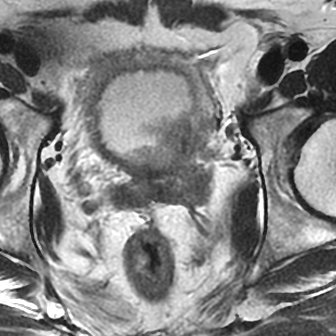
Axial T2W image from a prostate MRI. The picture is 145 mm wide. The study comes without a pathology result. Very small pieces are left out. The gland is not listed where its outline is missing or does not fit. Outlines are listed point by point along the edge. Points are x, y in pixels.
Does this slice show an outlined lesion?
Yes, one.
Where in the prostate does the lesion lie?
In the prostate region, mostly left of the midline.
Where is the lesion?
Outline 204,114 213,115 219,125 217,138 208,146 215,153 212,164 217,168 217,188 210,204 200,210 124,212 115,208 110,193 132,165 160,164 166,159 163,142 166,129.